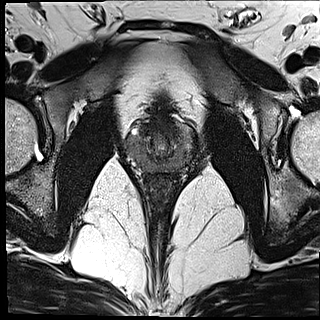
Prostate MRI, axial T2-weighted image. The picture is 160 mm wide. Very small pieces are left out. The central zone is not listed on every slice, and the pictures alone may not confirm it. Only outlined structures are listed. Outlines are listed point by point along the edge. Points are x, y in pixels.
The peripheral zone (PZ) lies on both sides: on the right at outline (134, 129) (143, 130) (147, 152) (153, 163) (146, 174) (134, 165) (129, 151) (129, 139); on the left at outline (179, 123) (195, 133) (195, 149) (193, 158) (177, 170) (171, 159) (179, 137). Position of the transition zone (TZ): outline (154, 133) (163, 133) (173, 139) (172, 156) (166, 159) (154, 159) (149, 156) (148, 139). Position of the central zone: outline (164, 162) (170, 163) (175, 170) (171, 173) (149, 173) (155, 165). Anterior fibromuscular stroma: outline (149, 124) (167, 124) (173, 126) (174, 130) (149, 130) (146, 128). The transition zone makes up about 25% of the gland's cross-section.